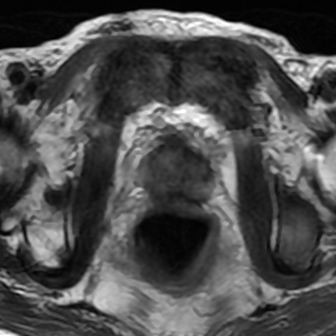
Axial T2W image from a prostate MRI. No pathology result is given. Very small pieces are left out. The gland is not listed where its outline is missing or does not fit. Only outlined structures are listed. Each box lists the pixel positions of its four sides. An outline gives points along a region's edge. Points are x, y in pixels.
- The slice passes through the prostate at the mid-gland.
- The prostate gland is at box left=142, top=141, right=214, bottom=203.
- The periprostatic adipose tissue is at outline (149, 105) (194, 106) (212, 112) (227, 123) (235, 141) (236, 202) (230, 202) (206, 157) (176, 131) (168, 130) (138, 152) (129, 194) (108, 222) (106, 209) (111, 196) (112, 159) (119, 145) (123, 120) (132, 111). It is outlined anterior to and on both sides of the prostate.
- The lesion is in the left side of the gland, at box left=180, top=148, right=209, bottom=189.